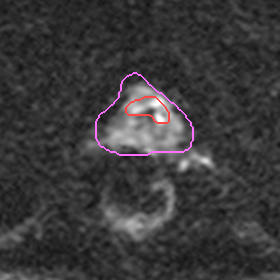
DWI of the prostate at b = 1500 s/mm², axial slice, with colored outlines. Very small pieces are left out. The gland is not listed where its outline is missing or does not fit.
Outlined in magenta: the prostate. Outlined in red: a lesion in the gland on both sides of the midline.
The lesion is hyperintense to the adjacent prostate tissue.